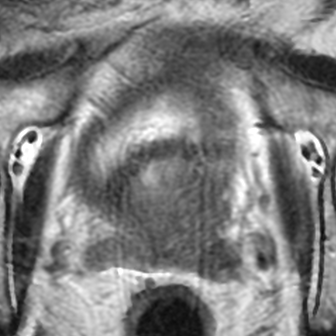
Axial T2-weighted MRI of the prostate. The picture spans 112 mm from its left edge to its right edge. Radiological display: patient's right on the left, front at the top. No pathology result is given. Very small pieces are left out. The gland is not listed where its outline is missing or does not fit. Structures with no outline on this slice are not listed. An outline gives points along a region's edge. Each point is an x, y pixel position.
The lesion is in the prostate region, left of the midline, at outline 212,231 232,238 248,256 250,279 244,286 213,290 193,275 195,245. Size on this slice: 21 x 18 mm.